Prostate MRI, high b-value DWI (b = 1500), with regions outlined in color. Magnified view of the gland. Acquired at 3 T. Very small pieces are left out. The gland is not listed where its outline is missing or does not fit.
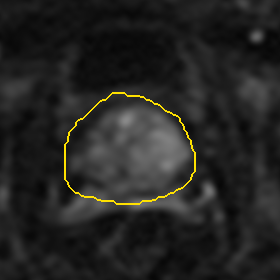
{"yellow": "prostate gland"}